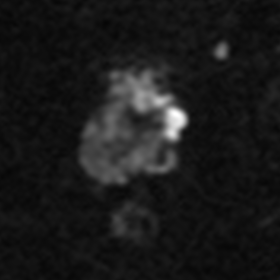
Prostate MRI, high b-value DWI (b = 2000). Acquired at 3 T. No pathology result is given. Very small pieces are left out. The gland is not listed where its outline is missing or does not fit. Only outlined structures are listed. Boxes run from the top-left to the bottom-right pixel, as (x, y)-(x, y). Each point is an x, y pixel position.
- The prostate is at box (77, 65)-(192, 192).
- The lesion is in the left side of the gland, at (172, 119). It is markedly hyperintense to the adjacent prostate tissue.